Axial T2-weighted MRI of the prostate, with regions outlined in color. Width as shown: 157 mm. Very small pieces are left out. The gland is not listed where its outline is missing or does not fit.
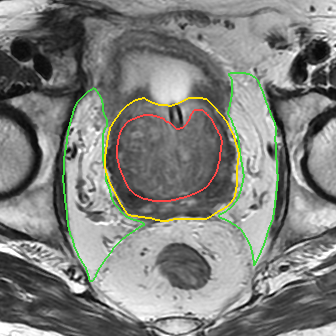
- The red line outlines the central gland.
- Green: the periprostatic fat.
- The yellow line outlines the prostate.